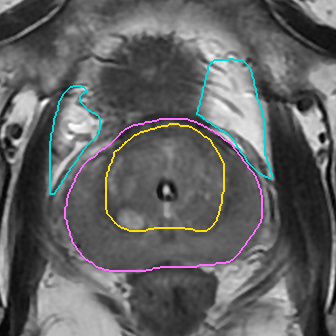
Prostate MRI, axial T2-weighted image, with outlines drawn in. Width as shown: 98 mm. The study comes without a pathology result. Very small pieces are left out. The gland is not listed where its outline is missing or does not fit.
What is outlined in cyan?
The periprostatic fat.
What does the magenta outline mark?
The prostate.
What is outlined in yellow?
The central gland.